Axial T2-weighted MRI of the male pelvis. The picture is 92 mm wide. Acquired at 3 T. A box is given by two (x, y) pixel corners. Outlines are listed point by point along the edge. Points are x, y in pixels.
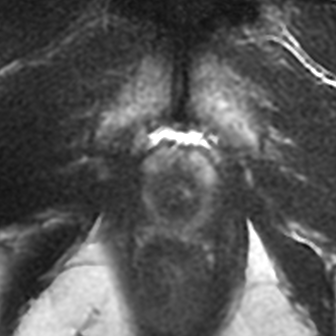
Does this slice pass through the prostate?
Yes.
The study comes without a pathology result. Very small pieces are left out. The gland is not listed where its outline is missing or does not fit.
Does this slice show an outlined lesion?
No.
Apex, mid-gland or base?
Apex.
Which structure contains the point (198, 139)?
The periprostatic adipose tissue.
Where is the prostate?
Box (137, 144)-(226, 237).
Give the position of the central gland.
Box (154, 167)-(200, 220).